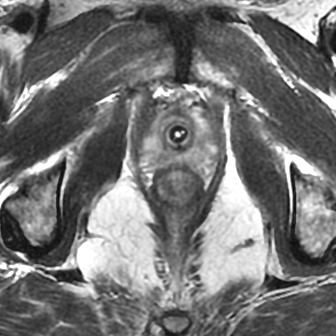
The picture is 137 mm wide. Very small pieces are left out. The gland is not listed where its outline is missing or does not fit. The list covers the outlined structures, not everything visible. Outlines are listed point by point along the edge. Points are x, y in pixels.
Findings: Prostate MRI, axial T2-weighted image. This slice is at the apex. The prostate is at outline (161, 104) (201, 106) (222, 133) (225, 151) (209, 191) (185, 172) (138, 171) (141, 135). The central gland is at outline (176, 108) (193, 117) (193, 150) (164, 151) (158, 144) (156, 122). Periprostatic adipose tissue: outline (172, 79) (212, 83) (216, 94) (193, 104) (148, 101) (147, 86). It is outlined anterior to the prostate. This slice has no outlined lesion.